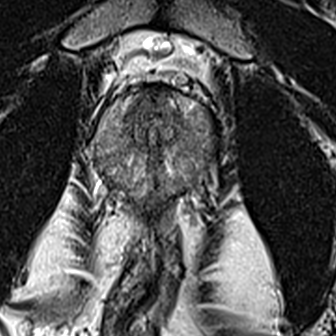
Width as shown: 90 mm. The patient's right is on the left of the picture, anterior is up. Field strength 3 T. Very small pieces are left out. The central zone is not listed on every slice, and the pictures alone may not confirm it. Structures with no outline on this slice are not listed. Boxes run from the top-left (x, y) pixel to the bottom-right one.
{"study": "T2-weighted prostate MRI, transverse slice", "peripheral zone": "right box (93, 99) to (145, 188); left box (166, 97) to (214, 187)", "transition zone": "box (124, 101) to (182, 151)", "anterior fibromuscular stroma (AFMS)": "box (135, 91) to (171, 101)", "gland size": "33 x 28 mm (transverse x anteroposterior)", "peripheral zone signal": "hyperintense to the transition zone"}